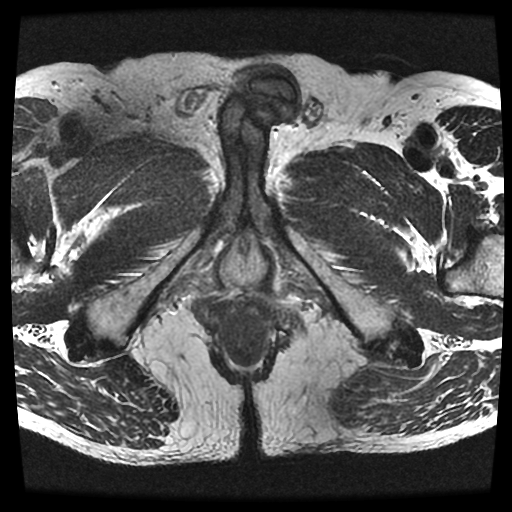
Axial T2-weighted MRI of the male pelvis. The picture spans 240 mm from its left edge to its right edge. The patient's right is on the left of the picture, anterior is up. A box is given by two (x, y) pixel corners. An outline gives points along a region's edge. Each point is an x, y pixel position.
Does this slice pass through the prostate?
The prostate is not on this slice. The slice is inferior to the prostate apex.